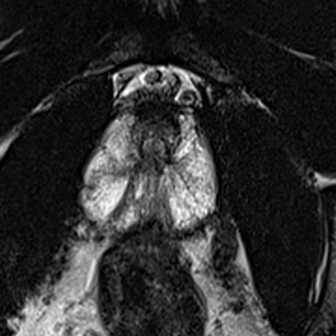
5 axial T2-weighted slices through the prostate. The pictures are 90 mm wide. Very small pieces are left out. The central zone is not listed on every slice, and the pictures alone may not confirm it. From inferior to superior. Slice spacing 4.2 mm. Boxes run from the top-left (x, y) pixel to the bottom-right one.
Picture 1. Position of the peripheral zone (PZ): box (84, 113) to (216, 227).
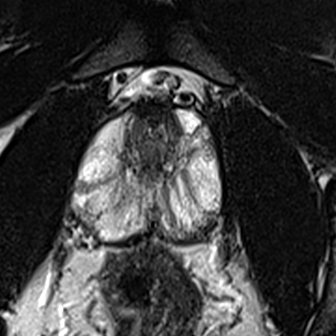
Picture 2. Transition zone (TZ): box (121, 116) to (183, 180).
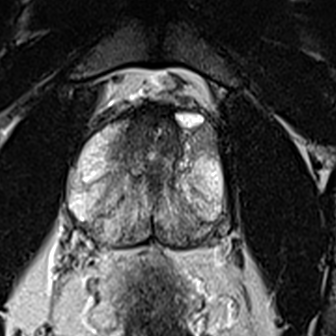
Picture 3. Transition zone (TZ): box (121, 118) to (192, 195).
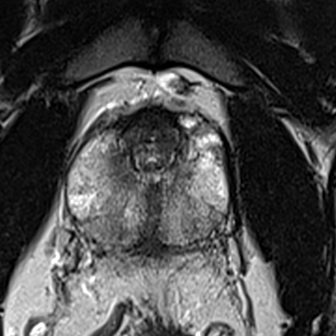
Picture 4. The transition zone (TZ) is at box (125, 118) to (188, 178).
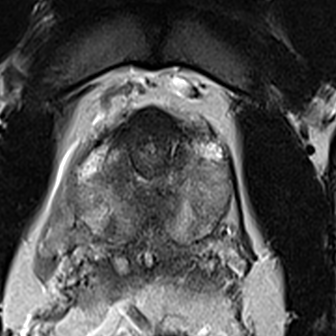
Picture 5. Position of the transition zone (TZ): box (121, 122) to (188, 180).
Summary: At its widest the gland measures about 42 mm transverse by 37 mm anteroposterior. The transition zone accounts for about 20% of the outlined gland volume. About 75% of the outlined gland is peripheral zone.